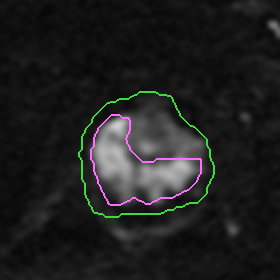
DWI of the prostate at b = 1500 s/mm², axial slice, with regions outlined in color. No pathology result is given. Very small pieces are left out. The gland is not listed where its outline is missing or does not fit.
The green line outlines the prostate. Magenta: a lesion in the right side of the gland, crossing the midline.
Relative to the tissue around it, the lesion is markedly hyperintense.